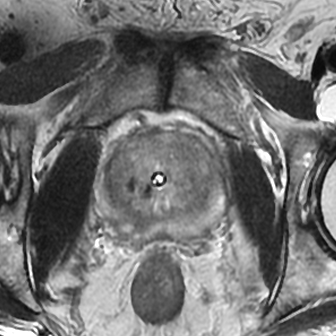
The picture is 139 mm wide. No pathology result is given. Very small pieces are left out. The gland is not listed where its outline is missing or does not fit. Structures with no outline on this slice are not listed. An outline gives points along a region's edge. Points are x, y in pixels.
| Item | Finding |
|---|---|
| Study | T2-weighted prostate MRI, transverse slice |
| Level | mid-gland |
| Prostate gland | outline (141, 126) (180, 128) (209, 144) (228, 180) (230, 212) (222, 223) (192, 241) (156, 239) (133, 245) (103, 234) (91, 208) (94, 174) (112, 147) |
| Central gland | outline (144, 128) (187, 134) (211, 154) (212, 199) (187, 220) (137, 224) (122, 217) (107, 194) (110, 157) |
| Periprostatic adipose tissue | outline (175, 106) (195, 109) (211, 122) (222, 137) (221, 158) (208, 141) (191, 133) (173, 128) (142, 127) (128, 133) (112, 148) (94, 175) (98, 142) (110, 118) (131, 107) (152, 109) (158, 114); anterior to the gland; 7 mm thick in the anterior midline |
| Lesion | none outlined |
| Gland size | 57 x 48 mm (transverse x anteroposterior) |